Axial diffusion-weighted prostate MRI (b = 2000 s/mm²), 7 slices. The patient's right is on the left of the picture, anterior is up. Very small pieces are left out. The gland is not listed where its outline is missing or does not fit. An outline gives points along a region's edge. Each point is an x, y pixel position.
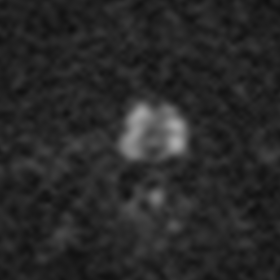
Picture 1. Prostate gland: outline (136, 85) (154, 85) (168, 98) (192, 98) (203, 107) (209, 131) (194, 163) (176, 172) (123, 172) (105, 155) (104, 117). Lesion 1 (gland on both sides of the midline): outline (136, 93) (154, 93) (162, 106) (195, 120) (192, 144) (180, 160) (161, 165) (149, 153) (121, 151) (120, 118).
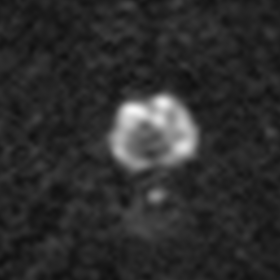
Picture 2. Position of the prostate gland: outline (123, 80) (180, 84) (200, 99) (214, 139) (198, 173) (120, 178) (99, 167) (94, 126) (112, 87). Lesion 1 lies in the gland on both sides of the midline: outline (135, 88) (172, 89) (191, 103) (196, 149) (189, 160) (167, 160) (154, 134) (112, 119) (112, 100).
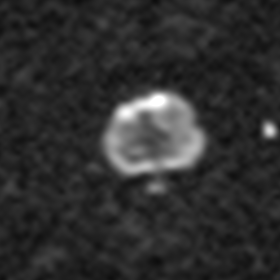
Picture 3. The prostate gland is at outline (156, 75) (178, 81) (209, 121) (209, 154) (183, 178) (123, 182) (94, 157) (94, 122) (118, 90). Lesion 1 is in the anterior gland on both sides of the midline, at outline (154, 85) (176, 85) (182, 91) (182, 109) (173, 119) (128, 133) (110, 133) (104, 127) (104, 117) (114, 102).
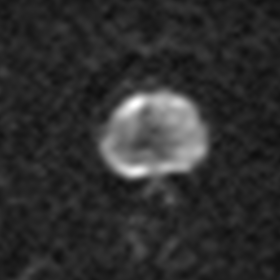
Picture 4. Position of the prostate gland: outline (128, 84) (176, 84) (200, 98) (223, 138) (213, 168) (185, 182) (94, 177) (90, 130) (107, 99). Lesion 1 (right anterior gland): outline (131, 87) (160, 97) (161, 123) (141, 138) (117, 138) (111, 107).
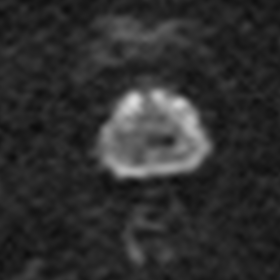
Picture 5. Position of the prostate gland: outline (152, 76) (181, 81) (208, 103) (222, 134) (221, 158) (213, 171) (185, 181) (109, 185) (86, 161) (86, 123) (118, 81).
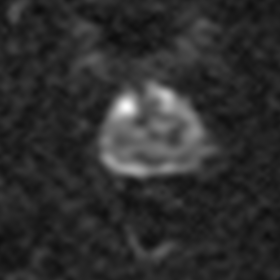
Picture 6. Position of the prostate gland: outline (127, 72) (173, 77) (195, 90) (226, 144) (225, 159) (215, 168) (166, 177) (101, 172) (91, 158) (86, 123) (96, 94). Lesion 2 (right side of the gland): outline (123, 81) (137, 81) (152, 103) (146, 133) (131, 142) (108, 135) (108, 100).
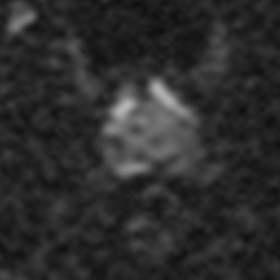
Picture 7. Prostate gland: outline (127, 72) (172, 72) (203, 94) (217, 139) (212, 189) (167, 190) (111, 177) (91, 158) (90, 122) (100, 90). Lesion 2 is in the anterior gland on both sides of the midline, at outline (145, 81) (167, 85) (181, 94) (195, 108) (195, 131) (180, 133) (145, 109) (128, 137) (118, 142) (101, 141) (99, 111) (105, 98) (119, 85).
Lesion 1: gland on both sides of the midline, outlined on pictures 1 to 4; markedly hyperintense to the adjacent tissue on picture 2. Lesion 2 is in the right anterior gland, crossing the midline, on pictures 6 to 7, largest on picture 7; hyperintense to the adjacent tissue on picture 7.